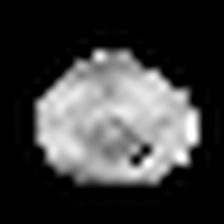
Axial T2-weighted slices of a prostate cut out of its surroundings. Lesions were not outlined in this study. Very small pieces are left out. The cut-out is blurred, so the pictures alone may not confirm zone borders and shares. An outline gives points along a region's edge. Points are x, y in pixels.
Picture 1. Peripheral zone: outline (184, 92) (198, 112) (198, 142) (185, 164) (154, 184) (78, 183) (58, 173) (37, 142) (36, 112) (42, 102) (79, 145) (117, 164) (137, 164) (178, 123).
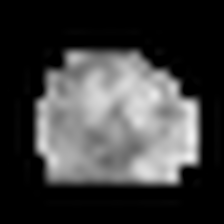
Picture 2. Position of the peripheral zone: outline (184, 100) (198, 104) (199, 153) (197, 162) (184, 167) (176, 183) (54, 184) (47, 180) (36, 145) (40, 102) (69, 135) (109, 155) (128, 156) (155, 145) (162, 131) (178, 122).
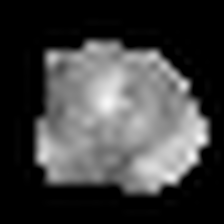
Picture 3. Position of the peripheral zone: outline (193, 101) (207, 121) (207, 143) (179, 181) (156, 193) (126, 193) (108, 184) (50, 183) (37, 161) (40, 121) (79, 145) (118, 156) (156, 145).
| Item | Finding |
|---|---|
| Gland | largest cross-section on picture 3 |
| Central gland | about 60% of the outlined gland |